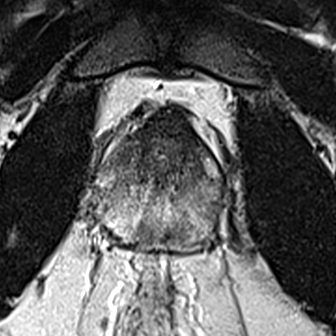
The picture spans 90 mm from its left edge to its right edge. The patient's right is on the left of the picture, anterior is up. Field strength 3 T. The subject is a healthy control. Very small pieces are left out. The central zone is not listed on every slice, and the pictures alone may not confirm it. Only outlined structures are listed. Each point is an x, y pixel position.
Findings: Prostate MRI, axial T2-weighted image. Peripheral zone: right part (122, 200); left part (202, 207). The transition zone is at (168, 174). Position of the central zone: (164, 228). The gland measures 33 mm transverse by 28 mm anteroposterior on this slice. About 25% of the gland's area here is transition zone. The peripheral zone has higher T2 signal than the transition zone.